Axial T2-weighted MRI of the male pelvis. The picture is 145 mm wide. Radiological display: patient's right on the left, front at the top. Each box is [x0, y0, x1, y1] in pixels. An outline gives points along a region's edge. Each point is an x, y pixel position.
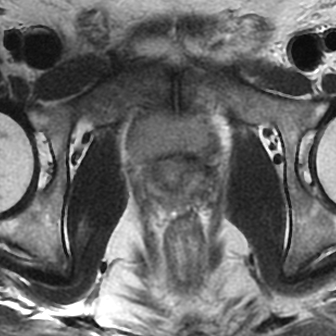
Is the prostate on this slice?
Yes.
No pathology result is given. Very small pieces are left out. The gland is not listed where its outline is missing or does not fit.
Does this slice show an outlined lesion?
Yes, two separate areas.
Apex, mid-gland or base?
Mid-gland.
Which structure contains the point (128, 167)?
The periprostatic adipose tissue.
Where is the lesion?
Outline 162,110 171,114 198,110 208,115 219,130 216,148 197,157 171,155 147,164 134,161 127,148 131,123 143,114; outline 210,166 221,172 220,191 212,205 193,209 182,197 180,174 187,169.
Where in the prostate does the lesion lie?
In the gland on both sides of the midline, in 2 parts on this slice.
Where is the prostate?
Outline 161,109 201,110 220,130 210,156 229,165 230,187 211,213 157,219 139,203 142,165 128,155 126,132 137,116.